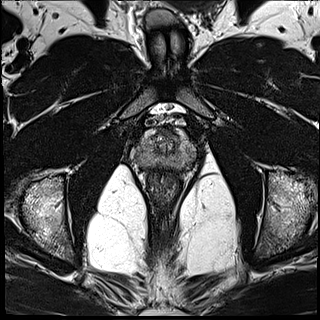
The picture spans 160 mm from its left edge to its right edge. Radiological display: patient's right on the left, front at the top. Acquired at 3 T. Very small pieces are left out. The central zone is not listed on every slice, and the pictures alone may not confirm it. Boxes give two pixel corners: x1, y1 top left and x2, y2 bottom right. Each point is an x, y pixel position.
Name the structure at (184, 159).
The peripheral zone.
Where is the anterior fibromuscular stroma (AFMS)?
Box x1=156 y1=124 x2=173 y2=130.
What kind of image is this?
Axial T2W image from a prostate MRI.